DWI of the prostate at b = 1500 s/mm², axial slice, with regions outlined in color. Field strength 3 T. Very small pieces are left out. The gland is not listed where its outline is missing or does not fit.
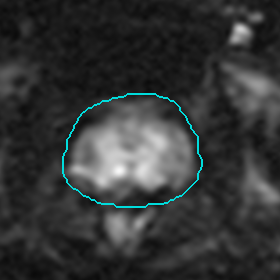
Cyan: the prostate gland.